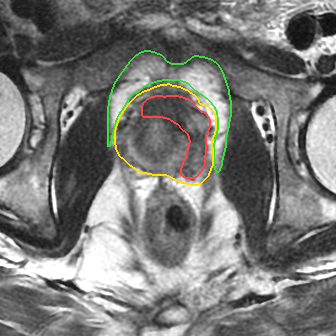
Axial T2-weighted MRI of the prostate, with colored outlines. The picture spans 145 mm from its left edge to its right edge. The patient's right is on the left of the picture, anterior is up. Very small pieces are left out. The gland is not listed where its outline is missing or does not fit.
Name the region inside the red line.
A lesion in the left side of the gland, crossing the midline.
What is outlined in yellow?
The prostate gland.
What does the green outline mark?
The periprostatic fat.